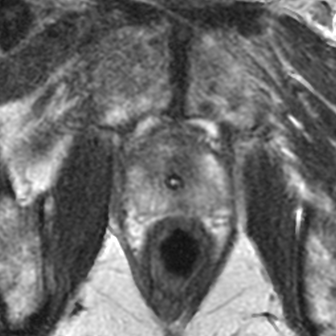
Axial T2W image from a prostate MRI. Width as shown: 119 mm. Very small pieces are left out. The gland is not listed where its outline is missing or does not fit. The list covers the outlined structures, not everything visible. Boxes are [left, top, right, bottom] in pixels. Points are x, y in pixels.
Level: apex. The prostate is at box [118, 133, 237, 217]. Periprostatic fat, in 2 parts: (136, 136); (209, 125). It lies anterior to the gland, on both sides of the midline, more on the right. This slice has no outlined lesion. The gland measures 42 mm transverse by 30 mm anteroposterior on this slice.